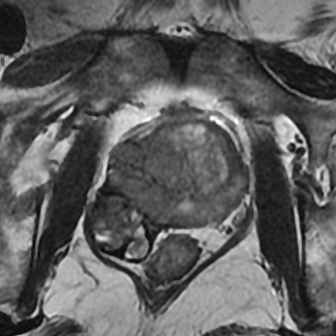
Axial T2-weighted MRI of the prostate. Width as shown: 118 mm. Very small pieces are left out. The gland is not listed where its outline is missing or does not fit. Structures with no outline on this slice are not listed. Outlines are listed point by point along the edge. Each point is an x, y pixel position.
Level: mid-gland. Position of the prostate gland: outline 176,111 201,112 231,133 246,165 242,192 226,211 199,224 168,225 143,216 148,251 139,259 128,259 123,247 104,249 92,227 112,194 108,167 114,151. The periprostatic adipose tissue is at outline 157,77 167,77 179,84 199,83 213,87 242,114 255,161 255,191 250,202 245,203 250,192 250,178 231,134 199,110 179,108 160,116 113,149 107,160 107,180 99,195 87,204 94,165 114,115 142,84. It is outlined anterior to and on both sides of the prostate. Fat-to-gland area ratio on this slice: about 0.4. The lesion lies in the right side of the gland: outline 154,128 168,128 182,157 182,194 170,222 150,213 140,215 147,249 132,257 132,239 103,246 94,229 115,195 113,156. Size on this slice: 47 x 27 mm. It occupies about 45% of the gland on this slice. It is mildly hypointense to the adjacent prostate tissue. On this slice the prostate is 54 mm wide and 52 mm front to back.